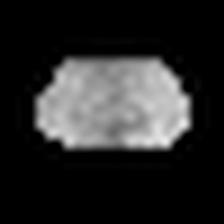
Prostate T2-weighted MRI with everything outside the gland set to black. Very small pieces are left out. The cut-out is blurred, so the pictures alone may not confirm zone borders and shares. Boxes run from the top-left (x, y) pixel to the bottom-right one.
Picture 1. Central gland: box (63, 58) to (171, 130).
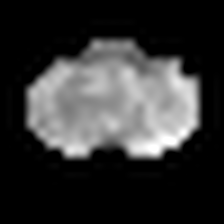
Picture 2. The central gland is at box (54, 40) to (172, 130).
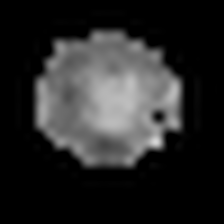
Picture 3. The central gland is at box (54, 31) to (163, 139).
About 60% of the outlined gland is central gland. About 40% of the outlined gland is peripheral zone.